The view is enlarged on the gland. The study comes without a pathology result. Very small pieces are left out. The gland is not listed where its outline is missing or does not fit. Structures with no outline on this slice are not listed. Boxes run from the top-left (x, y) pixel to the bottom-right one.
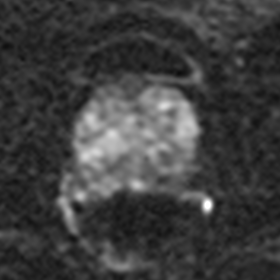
Axial diffusion-weighted MRI of the prostate (b = 1500 s/mm²). The prostate gland is at box (72, 81) to (202, 201). No lesion is outlined on this slice.